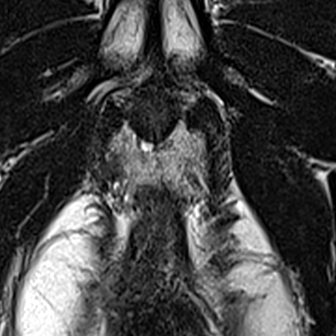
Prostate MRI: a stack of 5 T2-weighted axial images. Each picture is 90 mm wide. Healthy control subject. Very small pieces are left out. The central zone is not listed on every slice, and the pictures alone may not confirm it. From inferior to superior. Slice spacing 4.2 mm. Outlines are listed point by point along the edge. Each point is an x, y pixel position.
Picture 1. The peripheral zone (PZ) is at outline (124, 126) (151, 149) (161, 149) (178, 127) (190, 130) (200, 142) (202, 154) (202, 167) (194, 181) (175, 192) (133, 192) (114, 154).
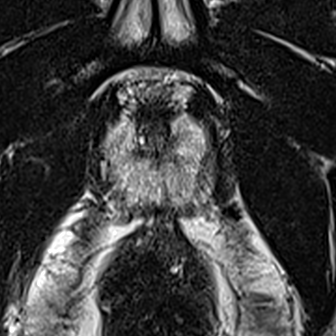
Picture 2. Transition zone (TZ): outline (141, 121) (167, 121) (172, 126) (176, 144) (162, 162) (153, 162) (133, 147) (131, 135).
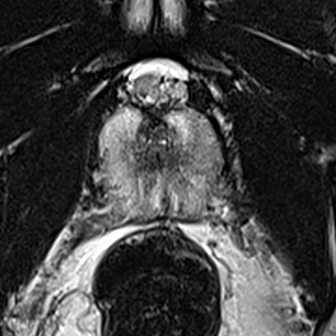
Picture 3. Transition zone (TZ): outline (149, 119) (184, 126) (186, 152) (173, 170) (132, 165) (132, 142).
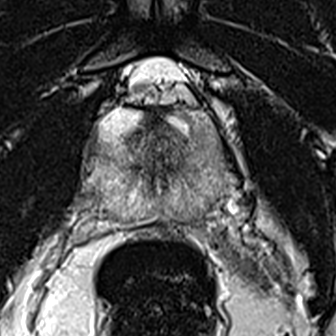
Picture 4. Transition zone (TZ): outline (149, 120) (169, 122) (190, 145) (188, 167) (170, 189) (152, 189) (132, 172) (130, 140).
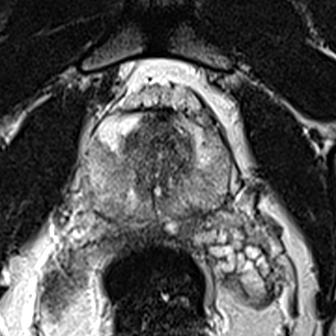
Picture 5. The transition zone (TZ) is at outline (150, 124) (176, 126) (196, 153) (173, 186) (145, 184) (130, 166) (128, 142).
At its widest the gland measures about 37 mm transverse by 30 mm anteroposterior. About 20% of the outlined gland is transition zone. The peripheral zone accounts for about 70% of the outlined gland volume.